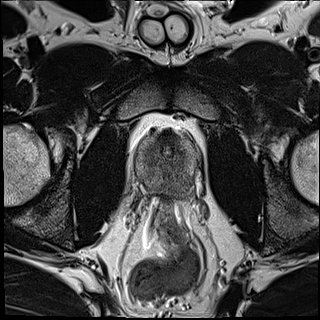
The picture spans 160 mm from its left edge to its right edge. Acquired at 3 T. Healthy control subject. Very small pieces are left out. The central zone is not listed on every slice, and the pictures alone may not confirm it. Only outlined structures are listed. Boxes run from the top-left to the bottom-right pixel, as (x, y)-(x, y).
{"study": "Axial T2-weighted MRI of the prostate", "peripheral zone": "right box (136, 135)-(161, 189); left box (177, 139)-(200, 194)", "transition zone": "box (150, 141)-(185, 176)", "central zone (CZ)": "box (151, 180)-(185, 198)", "anterior fibromuscular stroma (AFMS)": "box (158, 130)-(181, 141)", "gland size": "32 x 34 mm (transverse x anteroposterior)", "peripheral zone signal": "hyperintense to the transition zone"}